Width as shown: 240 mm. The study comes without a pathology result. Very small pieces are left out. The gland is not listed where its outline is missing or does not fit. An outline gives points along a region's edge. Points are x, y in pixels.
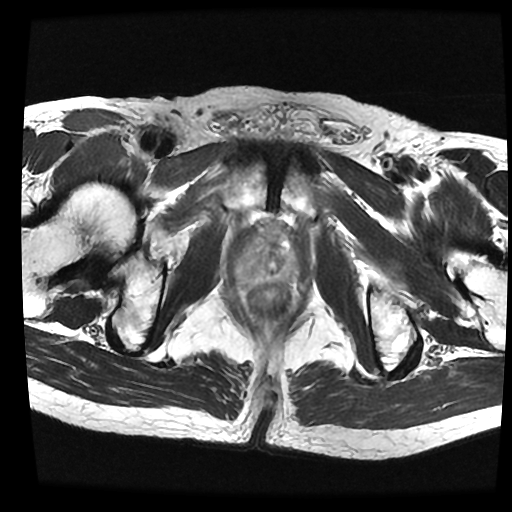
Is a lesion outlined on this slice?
No.
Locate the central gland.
Outline (268, 228) (284, 233) (292, 246) (285, 268) (276, 276) (261, 274) (247, 252) (251, 237).
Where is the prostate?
Outline (261, 217) (279, 218) (303, 238) (310, 264) (306, 285) (227, 287) (232, 237).
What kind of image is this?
Prostate MRI, axial T2-weighted image.
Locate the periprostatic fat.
Outline (252, 206) (260, 206) (268, 210) (278, 208) (291, 210) (296, 215) (297, 228) (292, 229) (275, 218) (262, 218) (247, 224) (240, 224) (239, 215).
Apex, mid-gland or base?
Apex.